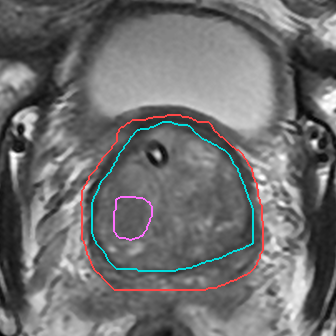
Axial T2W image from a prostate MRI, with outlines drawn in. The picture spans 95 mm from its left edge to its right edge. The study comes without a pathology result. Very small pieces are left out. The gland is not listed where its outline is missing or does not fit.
Cyan: the central gland. The red line outlines the prostate. Outlined in magenta: a lesion in the right posterior central gland.
This slice is at the base. Relative to the tissue around it, the lesion is mildly hypointense. The gland measures 51 mm transverse by 49 mm anteroposterior on this slice.